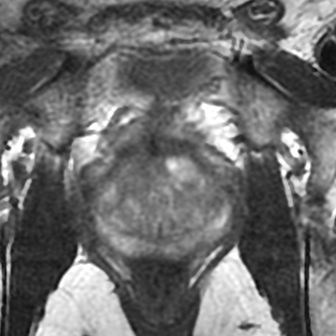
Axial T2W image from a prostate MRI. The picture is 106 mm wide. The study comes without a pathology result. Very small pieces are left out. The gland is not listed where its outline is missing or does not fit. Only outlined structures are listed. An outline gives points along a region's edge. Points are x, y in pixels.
{"level": "mid-gland", "prostate gland": "outline (150, 127) (180, 130) (247, 185) (236, 243) (205, 264) (122, 263) (93, 242) (77, 216) (76, 189) (89, 167)", "periprostatic adipose tissue": "outline (100, 94) (125, 97) (147, 111) (172, 109) (193, 97) (223, 100) (230, 106) (241, 132) (244, 162) (237, 162) (191, 133) (165, 127) (140, 127) (97, 149) (72, 174) (82, 116); anterior to the gland; 5 mm thick in the anterior midline", "lesion": "right anterior gland, crossing the midline; outline (127, 151) (150, 151) (167, 154) (170, 158) (171, 173) (168, 173) (167, 163) (162, 158) (146, 154) (129, 154) (123, 157) (110, 172) (110, 174) (115, 183) (116, 194) (121, 200) (129, 201) (131, 203) (136, 201) (147, 191) (167, 183) (170, 180) (170, 176) (173, 178) (173, 185) (168, 189) (152, 195) (139, 206) (128, 207) (115, 201) (112, 194) (112, 187) (107, 178) (107, 168) (118, 155); 22 x 17 mm", "gland size": "53 x 44 mm (transverse x anteroposterior)"}